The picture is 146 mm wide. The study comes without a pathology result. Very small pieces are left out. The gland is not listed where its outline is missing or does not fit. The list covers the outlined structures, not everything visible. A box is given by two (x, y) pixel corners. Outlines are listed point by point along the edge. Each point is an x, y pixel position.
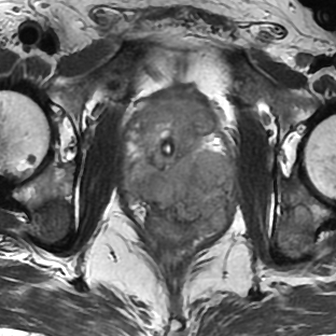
- Axial T2W image from a prostate MRI.
- Level: mid-gland.
- Position of the prostate: box (120, 85)-(240, 244).
- The central gland is at box (140, 91)-(213, 160).
- Periprostatic adipose tissue: outline (158, 43) (210, 51) (226, 60) (236, 96) (240, 147) (213, 101) (193, 85) (169, 85) (149, 91) (127, 118) (123, 132) (114, 134) (115, 110) (136, 71) (139, 57) (147, 47). It is outlined anterior to the prostate. In the midline the fat in front of the gland is 17 mm thick. Its area is about 0.4 times that of the gland on this slice.
- The lesion is in the posterior peripheral zone on both sides of the midline, at box (127, 146)-(233, 235). It measures 48 x 37 mm. It occupies about 40% of the gland on this slice.
- The gland measures 52 mm transverse by 69 mm anteroposterior on this slice.
- The central gland makes up about 25% of the gland's cross-section.